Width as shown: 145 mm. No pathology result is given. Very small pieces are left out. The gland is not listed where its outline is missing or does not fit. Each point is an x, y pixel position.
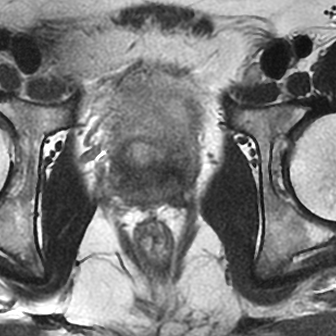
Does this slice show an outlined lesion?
Yes, one.
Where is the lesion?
(143, 187).
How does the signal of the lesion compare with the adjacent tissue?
Hypointense.
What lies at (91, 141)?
The periprostatic adipose tissue.
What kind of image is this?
T2-weighted prostate MRI, transverse slice.
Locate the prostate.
(146, 173).
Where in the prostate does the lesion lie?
In the gland on both sides of the midline.